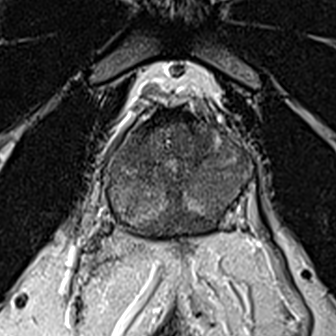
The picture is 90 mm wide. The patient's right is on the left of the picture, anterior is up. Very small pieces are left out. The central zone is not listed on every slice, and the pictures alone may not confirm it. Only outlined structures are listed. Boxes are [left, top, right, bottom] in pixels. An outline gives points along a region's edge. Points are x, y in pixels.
Axial T2W image from a prostate MRI. Peripheral zone (PZ): right part box [112, 135, 166, 227]; left part outline 204,125 213,127 233,147 242,151 248,162 246,178 221,216 203,214 189,205 183,194 205,174 209,164 211,148. Transition zone (TZ): box [138, 128, 209, 188]. Anterior fibromuscular stroma (AFMS): box [140, 112, 197, 132].